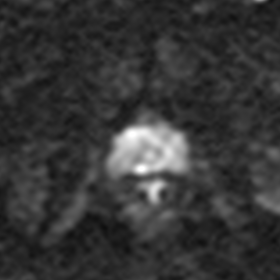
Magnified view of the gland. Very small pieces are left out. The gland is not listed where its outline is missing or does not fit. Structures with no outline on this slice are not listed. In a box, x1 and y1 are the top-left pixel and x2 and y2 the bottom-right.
Findings: DWI of the prostate at b = 1500 s/mm², axial slice. Position of the prostate: box x1=94 y1=107 x2=194 y2=190. No lesion is outlined on this slice.